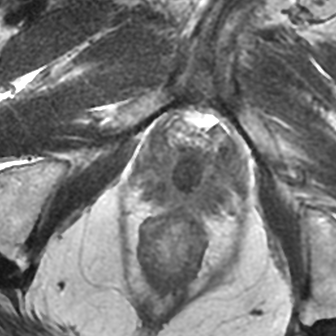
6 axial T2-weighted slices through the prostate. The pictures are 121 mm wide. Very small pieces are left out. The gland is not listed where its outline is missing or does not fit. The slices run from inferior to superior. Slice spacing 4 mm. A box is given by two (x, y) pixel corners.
Picture 1, apex. Prostate: box (140, 135)-(241, 218).
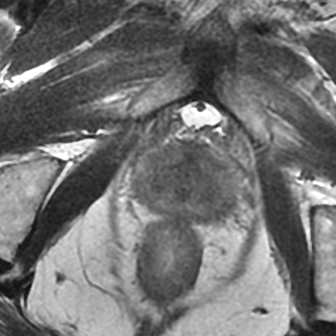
Picture 2, apex. Position of the prostate: box (128, 134)-(241, 228).
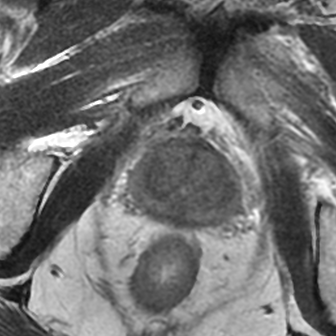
Picture 3, mid-gland. The prostate is at box (127, 129)-(244, 230).
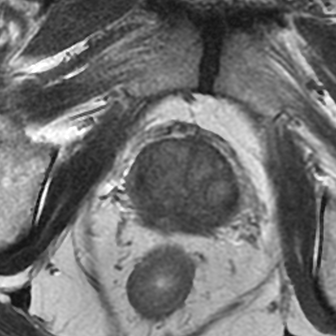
Picture 4, mid-gland. Prostate: box (126, 122)-(256, 235).
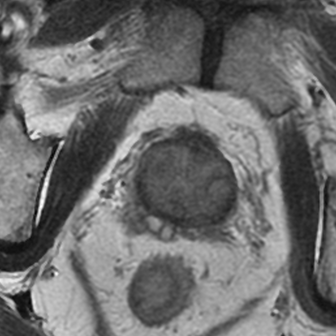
Picture 5, base. Position of the prostate: box (123, 127)-(244, 242).
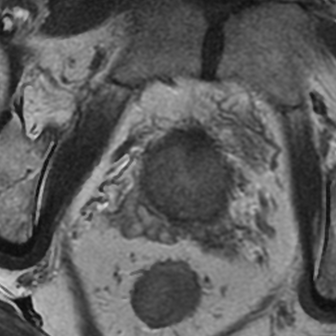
Picture 6, base. Prostate: box (140, 125)-(236, 229).
- The gland measures 47 x 41 x 24 mm (transverse x anteroposterior x craniocaudal), with an outlined volume of about 28 mL.
- No slice has an outlined lesion.
- The outlined periprostatic fat has a volume of about 26 mL, 0.9 times that of the gland.